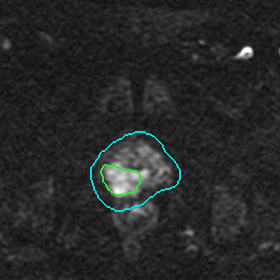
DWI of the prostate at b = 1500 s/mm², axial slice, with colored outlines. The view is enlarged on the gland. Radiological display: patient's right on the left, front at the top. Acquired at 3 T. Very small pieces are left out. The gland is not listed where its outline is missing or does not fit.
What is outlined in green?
A lesion in the right posterior gland.
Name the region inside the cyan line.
The prostate.
The lesion is markedly hyperintense to the adjacent prostate tissue.